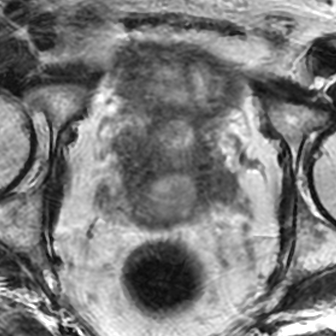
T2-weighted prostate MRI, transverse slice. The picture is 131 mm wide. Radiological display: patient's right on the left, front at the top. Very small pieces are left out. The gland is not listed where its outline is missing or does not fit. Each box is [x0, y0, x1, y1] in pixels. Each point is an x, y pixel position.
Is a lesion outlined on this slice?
Yes, one.
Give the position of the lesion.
Box [132, 162, 206, 229].
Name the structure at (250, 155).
The periprostatic adipose tissue.
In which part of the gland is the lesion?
In the prostate region, across the midline.